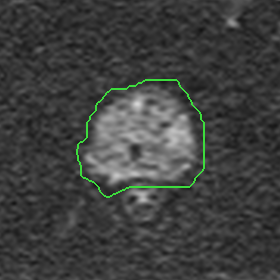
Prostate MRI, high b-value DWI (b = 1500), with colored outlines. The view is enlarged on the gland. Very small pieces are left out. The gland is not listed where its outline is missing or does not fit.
- The green line outlines the prostate.